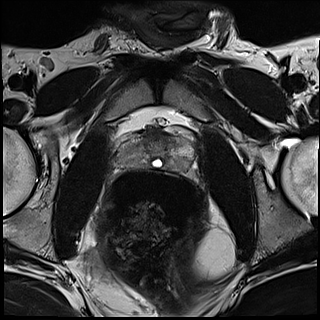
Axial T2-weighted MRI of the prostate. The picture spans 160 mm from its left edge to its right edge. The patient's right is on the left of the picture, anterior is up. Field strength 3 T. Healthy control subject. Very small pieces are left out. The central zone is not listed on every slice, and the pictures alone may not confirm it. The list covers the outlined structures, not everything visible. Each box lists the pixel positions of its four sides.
{"peripheral zone": "right box left=117, top=137, right=149, bottom=168; left box left=165, top=136, right=195, bottom=173", "transition zone (TZ)": "box left=142, top=137, right=172, bottom=150", "central zone": "box left=145, top=151, right=170, bottom=159", "anterior fibromuscular stroma": "box left=144, top=133, right=172, bottom=138", "transition zone share": "about 15% of the gland's area", "peripheral zone signal": "hyperintense to the transition zone"}